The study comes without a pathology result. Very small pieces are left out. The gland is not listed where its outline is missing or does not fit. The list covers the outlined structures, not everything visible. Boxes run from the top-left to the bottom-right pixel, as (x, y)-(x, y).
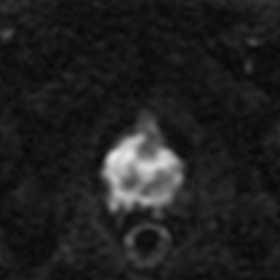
DWI of the prostate at b = 1500 s/mm², axial slice. The prostate gland is at box (89, 108)-(195, 214). The lesion lies in the right side of the gland: box (96, 127)-(148, 189). It is hyperintense to the adjacent prostate tissue.